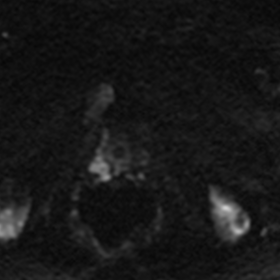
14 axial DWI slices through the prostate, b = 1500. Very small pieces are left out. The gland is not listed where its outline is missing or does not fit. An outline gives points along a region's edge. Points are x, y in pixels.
Picture 1. The prostate gland is at outline 106,116 119,118 141,140 161,154 163,165 155,178 125,191 110,193 96,193 81,185 73,172 73,159 90,134 92,126. The lesion (right posterior gland): outline 94,147 107,154 113,165 113,180 109,185 95,184 85,174 85,158.
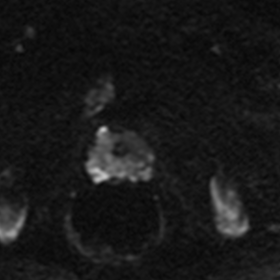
Picture 2. The prostate gland is at outline 115,120 125,120 156,143 161,154 161,167 146,187 116,193 94,193 81,183 77,175 77,155 103,126. The lesion lies in the right posterior gland: outline 92,154 120,175 118,182 110,186 96,186 85,178 85,161.
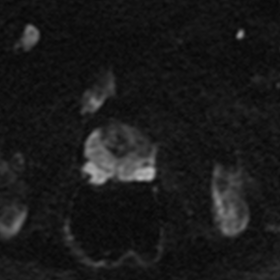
Picture 3. The prostate gland is at outline 105,115 121,118 165,147 165,179 155,189 146,193 136,193 129,189 106,193 89,189 77,181 77,170 64,150 75,130 93,118. The lesion (right side of the gland, in 2 parts on this slice, not all on that side): outline 92,126 99,126 105,134 105,150 116,167 114,180 89,183 81,172 77,140; outline 145,163 151,163 156,168 155,178 146,185 133,185 122,176 128,167 139,167.
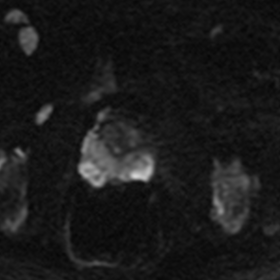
Picture 4. Position of the prostate gland: outline 115,105 132,107 150,117 161,141 161,168 153,180 141,187 117,187 112,191 83,189 73,169 73,146 77,136 95,118. The lesion lies in the gland on both sides of the midline: outline 96,131 120,152 128,152 149,144 157,145 159,152 152,170 142,180 122,176 114,180 107,180 102,184 84,183 79,166 79,151 90,135 92,140 83,153 83,164 86,175 90,180 100,180 104,176 111,176 119,172 139,175 152,159 152,148 132,156 116,156 109,152 94,135.
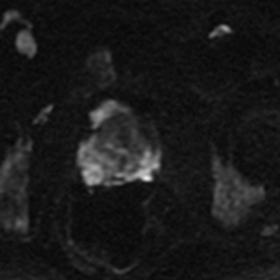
Picture 5. The prostate gland is at outline 106,94 114,94 129,102 139,102 155,118 163,132 163,149 167,155 163,185 121,187 93,193 77,181 72,167 72,135 81,128 83,106. The lesion (posterior gland on both sides of the midline, in 2 parts on this slice): outline 85,139 90,139 109,156 113,176 103,186 94,185 81,172 79,143; outline 138,146 149,146 156,154 154,175 145,182 132,182 123,178 137,154.
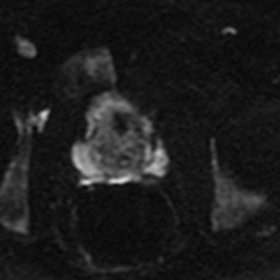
Picture 6. The prostate gland is at outline 111,83 129,85 165,119 182,140 180,172 155,191 134,195 108,195 86,189 66,189 60,182 60,159 66,145 83,128 85,100 93,90. The lesion (posterior gland on both sides of the midline): outline 151,133 164,133 167,136 174,150 174,163 142,182 131,186 88,187 74,182 66,174 68,156 80,135 92,145 96,156 103,163 122,169 139,163 144,158 146,155 139,146 139,139.
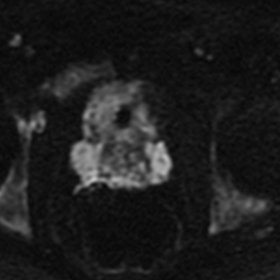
Picture 7. The prostate gland is at outline 107,75 125,77 146,87 155,96 159,120 165,128 176,165 174,189 155,193 144,199 101,199 75,189 62,179 58,166 59,150 73,136 89,86. The lesion is in the posterior gland on both sides of the midline, at outline 85,137 99,139 106,154 109,147 116,143 159,139 167,157 165,177 152,189 136,195 85,189 77,183 73,174 73,148.
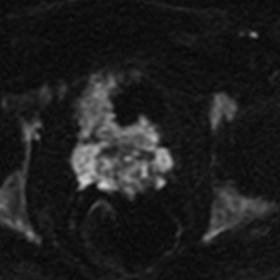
Picture 8. Prostate gland: outline 130,107 155,107 178,126 187,146 187,170 161,193 146,200 125,204 98,204 66,193 58,181 58,160 66,139 72,133 99,129 116,113. The lesion is in the gland on both sides of the midline, at outline 136,118 155,120 179,140 182,162 178,170 162,184 130,197 102,197 73,187 68,182 68,160 79,141 107,140 103,153 105,167 110,174 138,174 154,160 155,157 150,152 131,142 131,121.
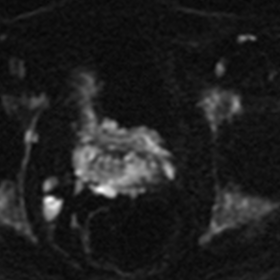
Picture 9. Prostate gland: outline 89,120 136,122 163,130 178,154 178,163 168,184 133,202 98,204 81,195 70,182 70,143 79,126. The lesion lies in the gland on both sides of the midline: outline 100,130 146,130 155,133 167,145 168,169 146,189 114,197 95,195 83,187 75,175 75,145 82,135.
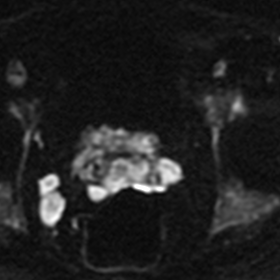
Picture 10. Position of the prostate gland: outline 119,111 137,111 163,124 189,158 191,179 185,186 156,200 119,208 87,208 74,197 66,181 70,145 77,130 85,122 93,122. The lesion lies in the gland on both sides of the midline: outline 117,124 135,126 161,141 183,165 183,178 146,195 120,193 103,200 90,200 81,195 82,188 75,181 75,157 83,133 90,128.
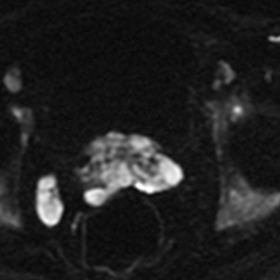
Picture 11. Position of the prostate gland: outline 113,130 145,133 171,147 191,166 189,183 179,193 167,199 121,195 101,210 91,210 81,204 70,182 70,165 74,155 87,139. The lesion lies in the gland on both sides of the midline: outline 131,141 148,143 170,156 182,168 182,177 159,193 145,193 128,184 119,184 106,197 83,198 81,184 104,180 114,175 108,169 96,166 96,156 104,150.
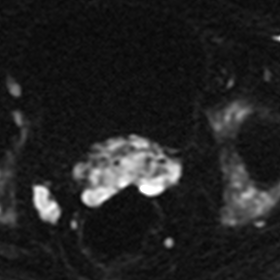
Picture 12. Prostate gland: outline 111,126 154,128 174,137 189,150 189,178 184,188 170,202 157,208 137,208 133,204 122,204 99,215 79,213 75,187 72,184 75,153 85,139. The lesion lies in the gland on both sides of the midline: outline 124,139 151,139 171,146 183,157 182,175 164,197 142,197 132,189 105,206 83,208 85,185 79,176 79,164 83,156 95,146.
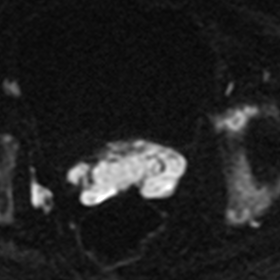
Picture 13. The prostate gland is at outline 140,133 160,133 189,150 193,168 185,181 183,195 164,206 156,206 139,193 129,191 95,210 82,209 79,196 64,181 66,163 103,143. The lesion (gland on both sides of the midline): outline 146,141 161,141 182,159 182,173 170,195 154,199 134,186 119,187 98,199 87,199 79,194 79,189 72,180 72,169 76,165 112,146.
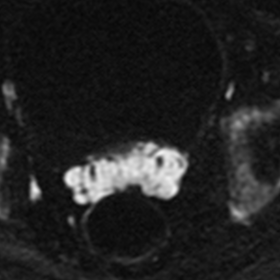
Picture 14. The prostate gland is at outline 147,135 174,135 189,149 193,172 187,178 185,189 178,200 159,206 141,206 132,199 119,199 88,210 74,210 62,202 57,171 63,163 99,146 126,139 141,139. The lesion (gland on both sides of the midline): outline 143,144 161,144 187,158 181,193 169,199 147,197 139,193 116,193 90,206 81,206 64,191 62,175 70,165 88,156 110,156.
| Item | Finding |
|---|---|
| Lesion | gland on both sides of the midline; pictures 1 to 14, largest on picture 10 |